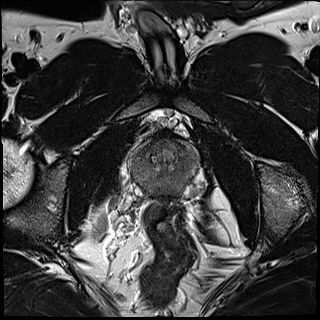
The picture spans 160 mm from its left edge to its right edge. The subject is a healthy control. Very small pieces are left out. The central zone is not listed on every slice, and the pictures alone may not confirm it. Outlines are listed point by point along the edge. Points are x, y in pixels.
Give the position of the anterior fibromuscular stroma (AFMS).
Outline 155,136 173,136 175,140 174,141 151,141.
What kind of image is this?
Axial T2W image from a prostate MRI.
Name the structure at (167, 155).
The transition zone.
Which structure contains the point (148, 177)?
The peripheral zone (PZ).